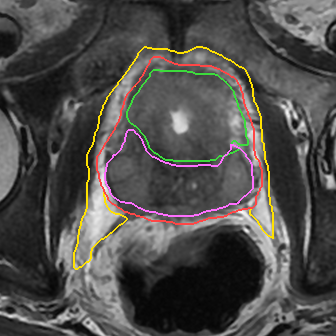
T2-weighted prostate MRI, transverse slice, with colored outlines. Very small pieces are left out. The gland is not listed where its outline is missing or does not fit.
- Green: the central gland.
- Outlined in yellow: the periprostatic adipose tissue.
- Red: the prostate.
- The magenta line outlines a lesion in the posterior peripheral zone on both sides of the midline.
This slice is at the mid-gland. About 45% of the gland's area here is central gland.